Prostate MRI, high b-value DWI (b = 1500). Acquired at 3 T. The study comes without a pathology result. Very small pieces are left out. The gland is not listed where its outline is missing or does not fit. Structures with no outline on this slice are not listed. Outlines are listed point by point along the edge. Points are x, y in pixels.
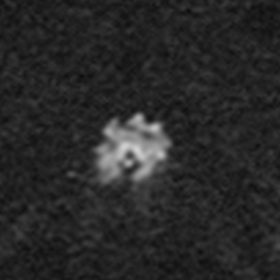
Position of the prostate: outline 129,94 146,94 162,107 171,108 180,126 185,144 183,164 177,178 166,187 129,190 98,187 89,180 86,150 95,108. The lesion is in the gland on both sides of the midline, at outline 136,101 152,116 166,120 166,130 174,139 174,154 165,169 133,162 123,146 107,146 100,136 100,120 107,113 129,110. It takes up about 40% of the gland's cross-section. It is hyperintense to the adjacent prostate tissue.